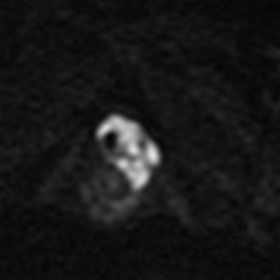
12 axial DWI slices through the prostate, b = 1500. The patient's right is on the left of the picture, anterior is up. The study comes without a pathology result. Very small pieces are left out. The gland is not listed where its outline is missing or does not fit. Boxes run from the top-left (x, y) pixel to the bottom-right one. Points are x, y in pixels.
Picture 1. The lesion (prostate region, across the midline): (124, 138).
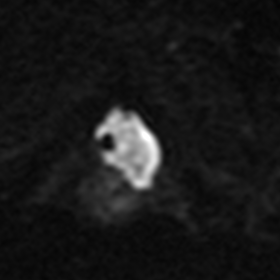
Picture 2. The prostate is at box (78, 99) to (165, 198). The lesion is in the gland on both sides of the midline, at box (90, 107) to (160, 195).
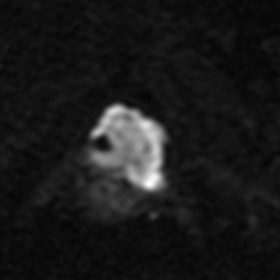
Picture 3. The prostate is at box (72, 99) to (180, 204). The lesion is in the gland on both sides of the midline, at box (78, 105) to (171, 195).
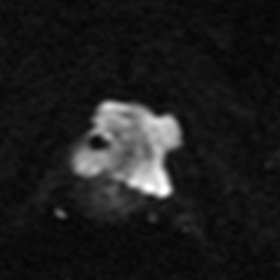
Picture 4. Position of the prostate: box (66, 90) to (189, 201). The lesion (gland on both sides of the midline): box (72, 96) to (183, 195).
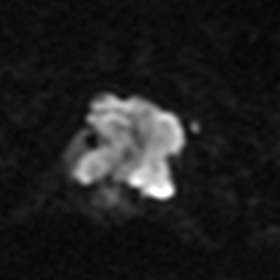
Picture 5. The prostate is at box (66, 90) to (192, 204). The lesion lies in the gland on both sides of the midline: box (72, 99) to (186, 198).
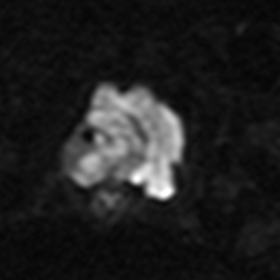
Picture 6. Prostate: box (57, 70) to (192, 207). The lesion lies in the gland on both sides of the midline: box (66, 81) to (186, 195).
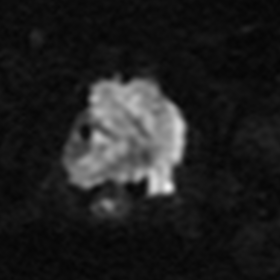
Picture 7. Prostate: box (63, 70) to (192, 198). The lesion is in the gland on both sides of the midline, at box (75, 72) to (183, 189).
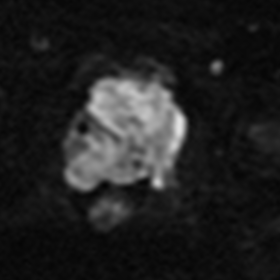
Picture 8. Position of the prostate: box (57, 67) to (195, 192). The lesion is in the gland on both sides of the midline, at box (66, 78) to (183, 183).
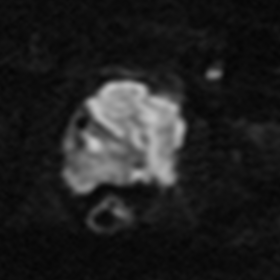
Picture 9. Prostate: box (60, 72) to (189, 195). The lesion is in the left side of the gland, crossing the midline, at box (84, 78) to (183, 180).
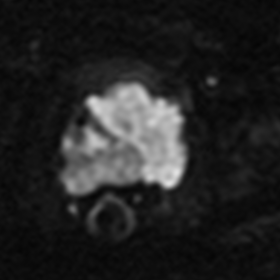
Picture 10. Position of the prostate: box (57, 75) to (192, 201). The lesion (left side of the gland, crossing the midline): box (84, 84) to (183, 183).
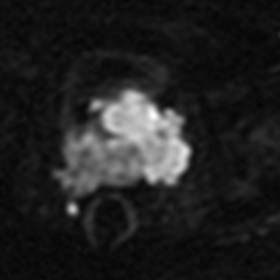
Picture 11. The prostate is at box (57, 84) to (195, 195). The lesion (left side of the gland, crossing the midline): box (95, 93) to (189, 180).
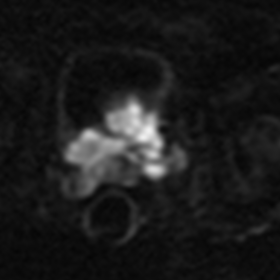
Picture 12. The prostate is at box (57, 96) to (168, 180). The lesion is in the gland on both sides of the midline, at box (57, 96) to (168, 180).
The lesion is in the gland on both sides of the midline, on pictures 1 to 12.